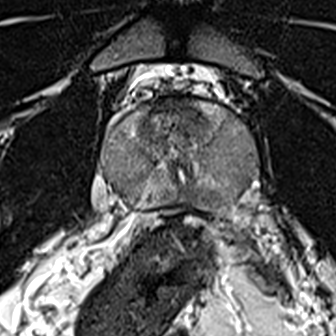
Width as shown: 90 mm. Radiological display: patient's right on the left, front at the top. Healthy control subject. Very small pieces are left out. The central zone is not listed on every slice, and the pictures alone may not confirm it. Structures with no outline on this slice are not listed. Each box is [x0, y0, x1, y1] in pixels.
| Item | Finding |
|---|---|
| Study | Prostate MRI, axial T2-weighted image |
| Peripheral zone | right box [106, 106, 153, 206]; left box [198, 100, 257, 198] |
| Transition zone | box [136, 107, 211, 163] |
| Central zone (CZ) | box [140, 163, 224, 211] |
| Anterior fibromuscular stroma | box [155, 99, 193, 112] |
| Transition zone share | about 25% of the gland's area |